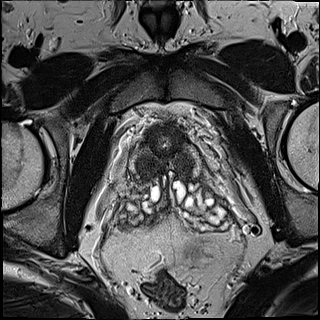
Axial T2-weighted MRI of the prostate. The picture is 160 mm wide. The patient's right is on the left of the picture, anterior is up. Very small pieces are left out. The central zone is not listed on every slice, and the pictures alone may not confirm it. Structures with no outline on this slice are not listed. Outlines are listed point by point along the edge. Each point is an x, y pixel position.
Peripheral zone: right part outline 137,143 141,143 144,146 142,155 134,165 135,169 140,174 140,180 134,179 130,175 130,168 128,166 128,159 134,152; left part outline 191,144 200,151 202,156 202,173 197,179 193,178 196,163 192,159 191,154 184,148 184,145.